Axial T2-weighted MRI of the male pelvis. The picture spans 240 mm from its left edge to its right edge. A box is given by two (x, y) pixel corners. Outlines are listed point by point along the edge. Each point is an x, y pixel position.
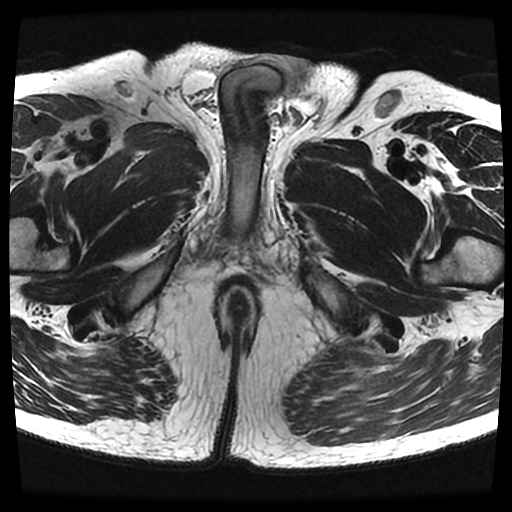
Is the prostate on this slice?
The prostate is not on this slice. The slice is inferior to the prostate apex.